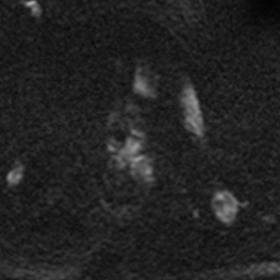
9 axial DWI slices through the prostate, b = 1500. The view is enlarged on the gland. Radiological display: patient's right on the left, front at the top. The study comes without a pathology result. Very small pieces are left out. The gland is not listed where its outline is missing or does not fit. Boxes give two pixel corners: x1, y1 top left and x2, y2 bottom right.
Picture 1. The lesion (prostate region, mostly left of the midline): box x1=105 y1=119 x2=158 y2=188.
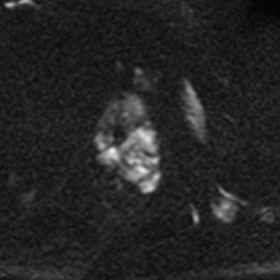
Picture 2. Prostate gland: box x1=83 y1=91 x2=172 y2=202. The lesion lies in the gland on both sides of the midline: box x1=90 y1=121 x2=163 y2=193.
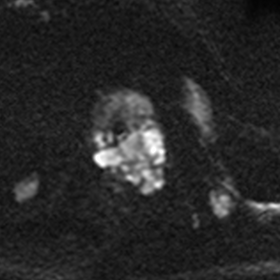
Picture 3. The prostate gland is at box x1=83 y1=82 x2=177 y2=204. The lesion (left side of the gland, crossing the midline): box x1=92 y1=124 x2=170 y2=199.
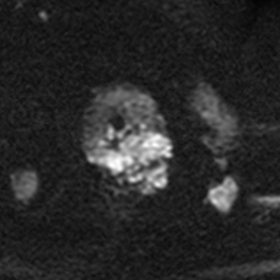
Picture 4. Position of the prostate gland: box x1=80 y1=73 x2=179 y2=197. The lesion is in the posterior gland on both sides of the midline, at box x1=90 y1=128 x2=172 y2=192.
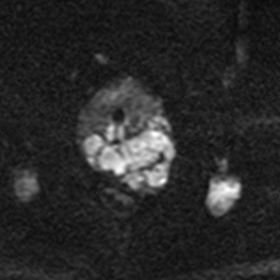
Picture 5. Prostate gland: box x1=71 y1=69 x2=186 y2=200. The lesion (posterior gland on both sides of the midline): box x1=80 y1=114 x2=177 y2=193.
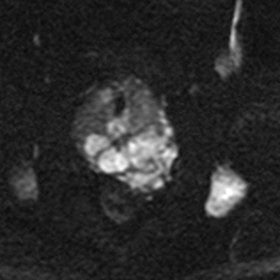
Picture 6. Position of the prostate gland: box x1=66 y1=76 x2=188 y2=200. The lesion lies in the posterior gland on both sides of the midline: box x1=78 y1=126 x2=177 y2=190.
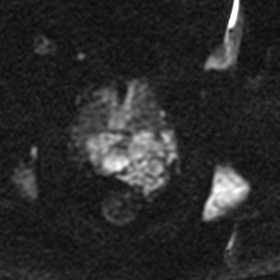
Picture 7. The prostate gland is at box x1=67 y1=76 x2=190 y2=209. The lesion is in the gland on both sides of the midline, at box x1=82 y1=124 x2=176 y2=198.
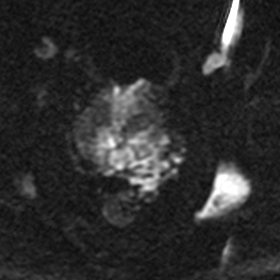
Picture 8. Prostate gland: box x1=71 y1=87 x2=181 y2=209. The lesion (left side of the gland, crossing the midline): box x1=91 y1=122 x2=170 y2=199.
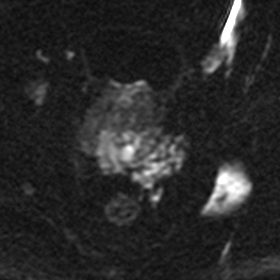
Picture 9. Prostate gland: box x1=69 y1=87 x2=188 y2=192. The lesion is in the gland on both sides of the midline, at box x1=83 y1=126 x2=177 y2=181.
Summary: The lesion is in the gland on both sides of the midline, on pictures 1 to 9; markedly hyperintense to the adjacent tissue on picture 5.